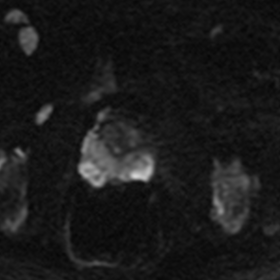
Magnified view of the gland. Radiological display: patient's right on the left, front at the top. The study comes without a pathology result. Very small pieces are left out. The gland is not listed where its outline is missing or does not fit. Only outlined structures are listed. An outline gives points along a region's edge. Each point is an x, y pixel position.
Findings: DWI of the prostate at b = 1500 s/mm², axial slice. Prostate: outline 115,105 132,107 150,117 161,141 161,168 153,180 141,187 117,187 112,191 83,189 73,169 73,146 77,136 95,118. The lesion (gland on both sides of the midline): outline 96,131 120,152 128,152 149,144 157,145 159,152 152,170 142,180 122,176 114,180 107,180 102,184 84,183 79,166 79,151 90,135 92,140 83,153 83,164 86,175 90,180 100,180 104,176 111,176 119,172 139,175 152,159 152,148 132,156 116,156 109,152 94,135. Relative to the tissue around it, it is markedly hyperintense.